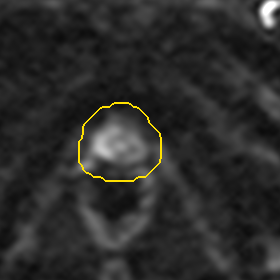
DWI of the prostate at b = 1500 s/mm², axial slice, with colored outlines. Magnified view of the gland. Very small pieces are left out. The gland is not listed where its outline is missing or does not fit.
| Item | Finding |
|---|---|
| Yellow | prostate |